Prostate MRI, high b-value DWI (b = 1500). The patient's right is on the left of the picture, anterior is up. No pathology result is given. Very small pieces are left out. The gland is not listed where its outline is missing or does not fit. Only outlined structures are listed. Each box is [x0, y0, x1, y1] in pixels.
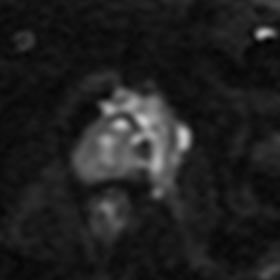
Findings: Prostate: box [73, 77, 196, 193]. The lesion is in the left side of the gland, crossing the midline, at box [97, 84, 189, 183]. It takes up about 45% of the gland's cross-section. It is hyperintense to the adjacent prostate tissue.